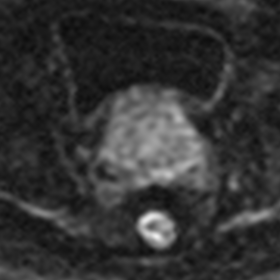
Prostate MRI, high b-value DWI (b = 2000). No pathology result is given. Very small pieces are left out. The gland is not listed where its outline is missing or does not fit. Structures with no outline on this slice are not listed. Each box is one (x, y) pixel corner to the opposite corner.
The prostate gland is at box (90, 83) to (224, 197). No lesion is outlined on this slice.